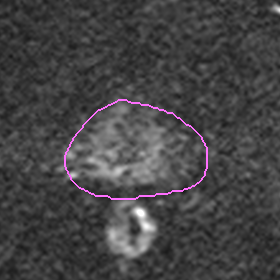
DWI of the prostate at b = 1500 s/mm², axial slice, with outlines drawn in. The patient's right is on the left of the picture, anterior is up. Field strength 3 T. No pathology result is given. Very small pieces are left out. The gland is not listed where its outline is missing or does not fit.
Magenta: the prostate gland.